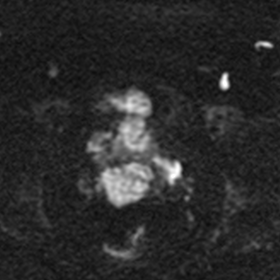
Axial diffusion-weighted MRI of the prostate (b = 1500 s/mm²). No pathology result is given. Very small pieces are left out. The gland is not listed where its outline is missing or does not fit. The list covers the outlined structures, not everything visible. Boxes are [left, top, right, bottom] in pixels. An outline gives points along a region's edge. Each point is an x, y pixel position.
Findings: Position of the prostate: box [66, 82, 187, 222]. The lesion (left side of the gland, crossing the midline): outline 116,92 141,94 152,112 155,143 167,157 179,164 179,177 175,181 168,181 156,171 152,195 142,205 126,213 118,213 112,209 102,194 99,179 99,169 122,164 138,155 121,139 121,126 117,113 109,104 109,99 112,99. It takes up about 40% of the gland's cross-section. It is markedly hyperintense to the adjacent prostate tissue.